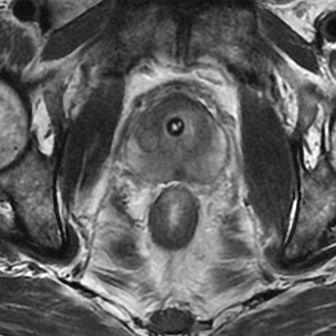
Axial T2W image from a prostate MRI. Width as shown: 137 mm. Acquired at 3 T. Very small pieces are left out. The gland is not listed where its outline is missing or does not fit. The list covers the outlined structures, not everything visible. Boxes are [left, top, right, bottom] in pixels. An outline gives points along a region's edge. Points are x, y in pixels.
- This slice is at the mid-gland.
- Position of the prostate gland: box [117, 82, 238, 192].
- The periprostatic adipose tissue is at outline 150,49 178,55 186,60 202,52 221,55 241,82 244,118 241,138 224,106 205,88 188,80 173,80 146,88 116,120 119,93 127,70. It is outlined anterior to and on both sides of the prostate. Fat-to-gland area ratio on this slice: about 0.5.
- The lesion (right side of the gland, crossing the midline, in 2 parts on this slice): outline 170,93 180,95 181,112 177,117 163,124 162,143 157,154 144,156 139,151 135,140 135,129 140,116 147,108 163,100; box [194, 111, 213, 159]. It is mildly hypointense to the adjacent prostate tissue.
- The gland measures 49 mm transverse by 45 mm anteroposterior on this slice.